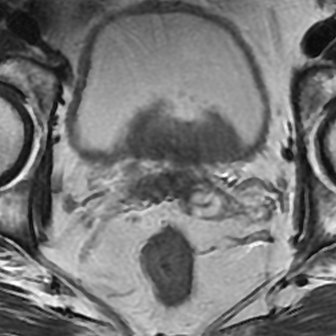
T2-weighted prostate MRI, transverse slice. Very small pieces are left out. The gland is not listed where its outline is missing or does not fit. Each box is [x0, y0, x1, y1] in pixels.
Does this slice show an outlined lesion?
Yes, one.
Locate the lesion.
Box [137, 169, 198, 206].
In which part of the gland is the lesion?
In the prostate region, mostly right of the midline.